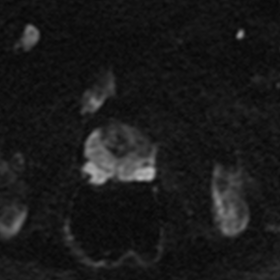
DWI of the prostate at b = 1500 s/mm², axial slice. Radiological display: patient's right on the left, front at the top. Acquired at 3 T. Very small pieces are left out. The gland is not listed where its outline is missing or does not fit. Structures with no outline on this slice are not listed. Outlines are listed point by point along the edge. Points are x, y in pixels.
- Prostate: outline 105,115 121,118 165,147 165,179 155,189 146,193 136,193 129,189 106,193 89,189 77,181 77,170 64,150 75,130 93,118.
- The lesion (right side of the gland, in 2 parts on this slice, not all on that side): outline 92,126 99,126 105,134 105,150 116,167 114,180 89,183 81,172 77,140; outline 145,163 151,163 156,168 155,178 146,185 133,185 122,176 128,167 139,167. It occupies about 35% of the gland on this slice. Relative to the tissue around it, it is markedly hyperintense.